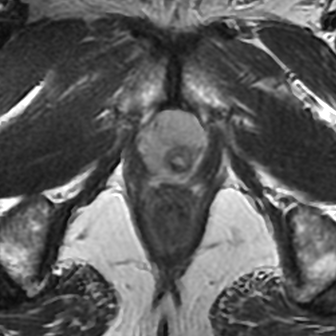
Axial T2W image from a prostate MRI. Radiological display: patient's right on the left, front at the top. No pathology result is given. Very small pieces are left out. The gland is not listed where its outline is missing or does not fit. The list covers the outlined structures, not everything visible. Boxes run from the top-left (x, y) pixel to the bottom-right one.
{"level": "apex", "prostate": "box (134, 100) to (220, 188)", "lesion": "anterior gland on both sides of the midline; box (151, 109) to (208, 148); about 30% of the gland's cross-section"}